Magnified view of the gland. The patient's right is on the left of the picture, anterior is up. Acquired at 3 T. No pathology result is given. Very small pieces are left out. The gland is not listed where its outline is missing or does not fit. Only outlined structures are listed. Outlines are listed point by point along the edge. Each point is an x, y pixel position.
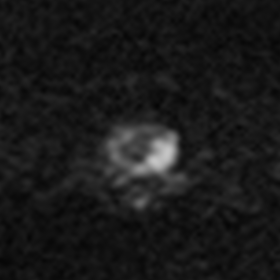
Findings: Axial diffusion-weighted MRI of the prostate (b = 1500 s/mm²). Position of the prostate: outline 123,117 167,117 193,133 194,153 173,182 138,186 100,165 100,142. The lesion (left side of the gland, crossing the midline): outline 161,129 174,130 181,137 182,153 166,173 159,177 139,177 131,172 131,156. It occupies about 35% of the gland on this slice. It is markedly hyperintense to the adjacent prostate tissue.